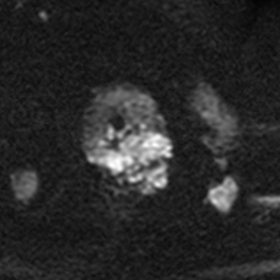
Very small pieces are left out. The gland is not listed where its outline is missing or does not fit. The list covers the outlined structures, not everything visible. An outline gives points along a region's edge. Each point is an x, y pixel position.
- DWI of the prostate at b = 1500 s/mm², axial slice.
- Position of the prostate gland: outline 112,73 122,73 146,92 158,96 175,124 179,168 170,193 164,197 151,197 127,190 85,163 83,141 80,140 80,116 92,93.
- The lesion lies in the posterior gland on both sides of the midline: outline 154,128 172,134 168,149 170,181 161,190 149,192 139,188 91,162 90,151 99,137 128,135. It occupies about 40% of the gland on this slice. Relative to the tissue around it, it is markedly hyperintense.